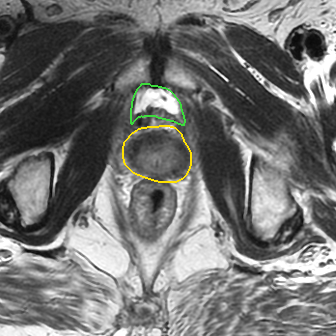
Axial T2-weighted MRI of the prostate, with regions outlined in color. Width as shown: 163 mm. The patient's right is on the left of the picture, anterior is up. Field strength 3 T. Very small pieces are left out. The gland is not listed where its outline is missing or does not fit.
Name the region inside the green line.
The periprostatic adipose tissue.
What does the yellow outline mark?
The prostate gland.
The gland measures 32 mm transverse by 26 mm anteroposterior on this slice.